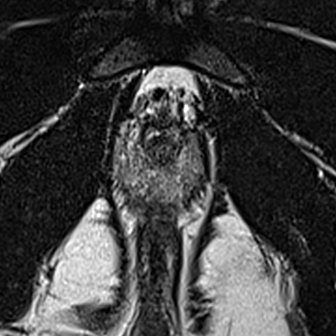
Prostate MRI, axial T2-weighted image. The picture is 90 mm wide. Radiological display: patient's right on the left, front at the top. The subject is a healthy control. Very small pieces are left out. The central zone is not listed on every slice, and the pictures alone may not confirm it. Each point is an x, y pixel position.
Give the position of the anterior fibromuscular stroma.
(156, 122).
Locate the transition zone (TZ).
(163, 145).
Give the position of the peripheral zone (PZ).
(156, 184).